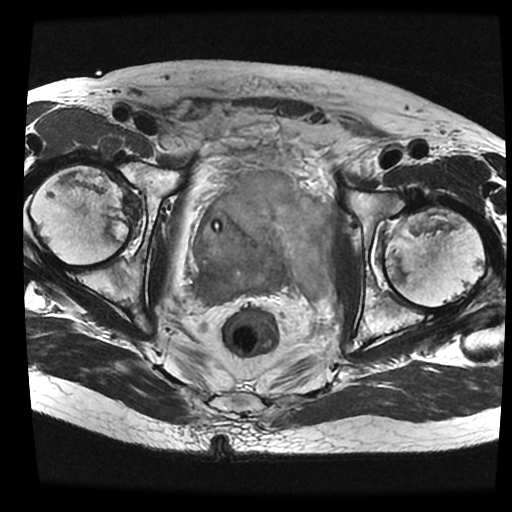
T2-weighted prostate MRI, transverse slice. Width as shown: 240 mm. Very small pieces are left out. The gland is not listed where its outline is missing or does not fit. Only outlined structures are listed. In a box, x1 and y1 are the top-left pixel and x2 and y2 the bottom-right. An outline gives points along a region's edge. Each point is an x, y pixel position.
Prostate gland: box x1=189 y1=165 x2=345 y2=311. Periprostatic fat: (214, 172). It is outlined anterior to the prostate, on both sides of the midline, more on the right. The lesion lies in the left side of the gland, crossing the midline: outline 260,167 287,170 308,192 328,191 336,199 339,268 333,302 309,304 295,271 292,284 273,297 242,297 219,308 197,299 199,271 237,266 260,246 293,266 267,206 236,187 244,171. It measures 79 x 65 mm. It occupies about 60% of the gland on this slice. On this slice the prostate is 73 mm wide and 68 mm front to back.